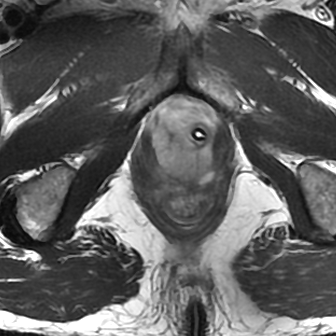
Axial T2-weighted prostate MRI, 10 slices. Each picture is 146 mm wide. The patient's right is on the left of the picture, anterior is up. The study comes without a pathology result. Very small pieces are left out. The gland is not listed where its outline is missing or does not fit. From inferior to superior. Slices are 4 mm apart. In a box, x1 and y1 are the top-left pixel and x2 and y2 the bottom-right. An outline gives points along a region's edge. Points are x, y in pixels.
Picture 1, apex. The lesion is in the gland on both sides of the midline, at box x1=150 y1=98 x2=219 y2=185.
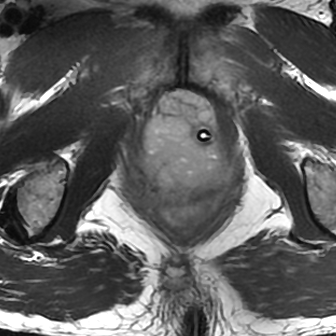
Picture 2, apex. The lesion is in the gland on both sides of the midline, at box x1=141 y1=89 x2=231 y2=202.
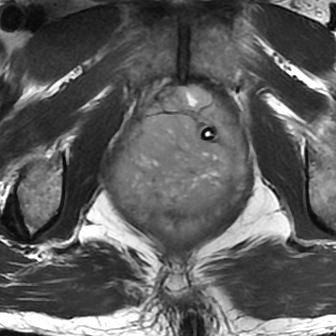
Picture 3, apex. The lesion is in the gland on both sides of the midline, in 2 parts on this slice, at box x1=110 y1=114 x2=230 y2=218; box x1=160 y1=84 x2=212 y2=112.
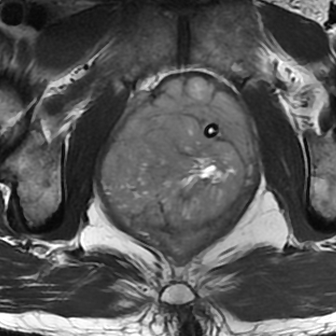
Picture 4, mid-gland. Position of the periprostatic fat: outline 163,65 214,67 234,79 242,89 243,95 234,95 227,86 214,80 207,74 196,73 186,73 174,77 162,87 158,87 146,93 134,92 133,79 137,75 143,71. The lesion (gland on both sides of the midline, in 2 parts on this slice): box x1=105 y1=113 x2=245 y2=230; outline 177,78 202,79 213,85 244,112 248,119 246,130 230,127 209,109 189,99 169,94 168,88.
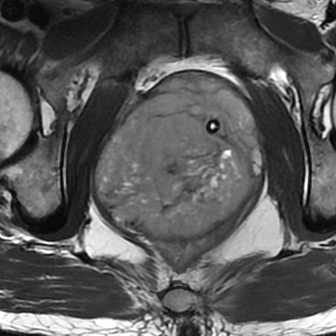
Picture 5, mid-gland. The periprostatic fat is at outline 163,52 174,52 182,58 198,54 225,56 232,68 248,84 252,97 245,97 237,89 216,78 193,74 180,75 152,93 133,89 133,78 137,72 151,57. The lesion (gland on both sides of the midline): box x1=100 y1=88 x2=266 y2=234.
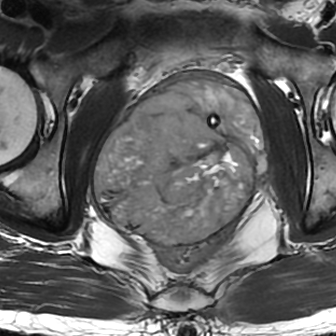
Picture 6, mid-gland. Position of the periprostatic fat: outline 219,42 235,42 244,50 260,106 248,88 218,70 177,75 145,96 132,91 127,70 136,47. The lesion is in the gland on both sides of the midline, in 2 parts on this slice, at box x1=91 y1=88 x2=257 y2=243; (218, 83).
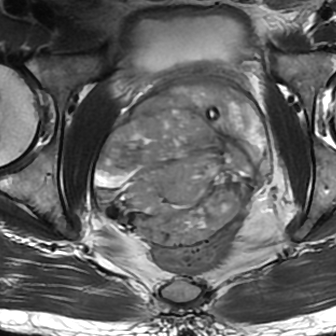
Picture 7, mid-gland. The lesion lies in the gland on both sides of the midline: box x1=97 y1=89 x2=254 y2=247.
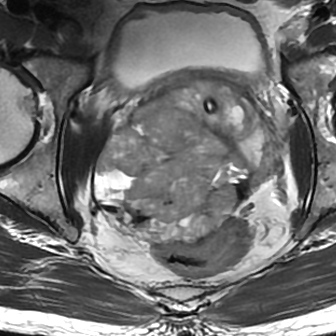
Picture 8, base. The lesion is in the gland on both sides of the midline, at box x1=99 y1=86 x2=252 y2=241.
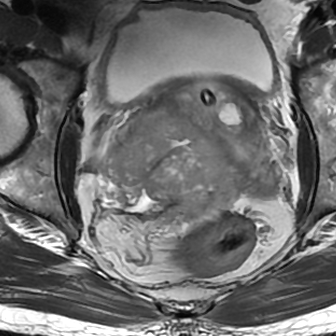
Picture 9, base. The lesion (right side of the gland, crossing the midline): box x1=116 y1=101 x2=276 y2=221.
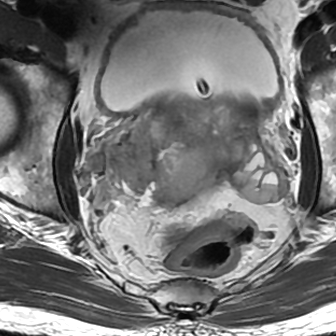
Picture 10. The lesion lies in the prostate region, across the midline: box x1=85 y1=99 x2=245 y2=206.
- Prostate: 82 mm transverse, 75 mm anteroposterior, 40 mm craniocaudal; outlined volume about 137 mL.
- The lesion: gland on both sides of the midline, outlined on pictures 1 to 10, about 100 mL.
- The outlined periprostatic fat has a volume of about 6.4 mL, 0.0 times that of the gland.